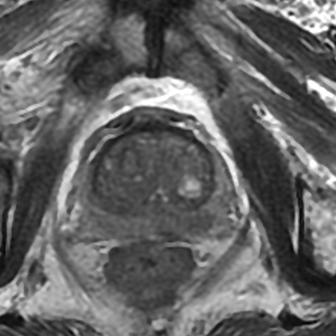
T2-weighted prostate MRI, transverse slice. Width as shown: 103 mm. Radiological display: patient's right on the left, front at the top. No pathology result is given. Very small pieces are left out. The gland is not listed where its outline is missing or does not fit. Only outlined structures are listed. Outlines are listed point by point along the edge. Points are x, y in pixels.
{"level": "mid-gland", "prostate": "outline 139,104 188,109 217,135 238,195 232,233 107,243 78,224 67,192 76,151 99,124", "central gland": "outline 152,124 188,130 202,144 217,171 217,195 200,207 141,218 103,214 94,183 104,149", "periprostatic fat": "outline 127,75 143,78 173,76 204,91 210,106 229,133 229,148 243,175 251,199 251,207 246,212 240,208 239,193 231,178 228,162 211,131 187,110 158,105 140,105 111,118 83,143 68,175 71,221 57,222 56,198 59,174 85,116 99,95; anterior to and on both sides of the gland", "lesion": "left posterior peripheral zone; outline 202,207 210,207 214,212 214,227 208,232 189,233 179,238 167,238 161,234 161,221 167,214 185,214; 18 x 8 mm"}